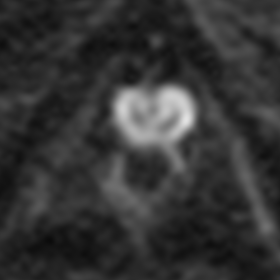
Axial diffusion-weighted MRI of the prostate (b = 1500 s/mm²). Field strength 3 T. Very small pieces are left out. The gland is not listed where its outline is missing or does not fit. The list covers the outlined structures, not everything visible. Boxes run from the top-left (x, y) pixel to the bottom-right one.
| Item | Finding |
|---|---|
| Prostate gland | box (96, 80) to (208, 159) |
| Lesion | none outlined |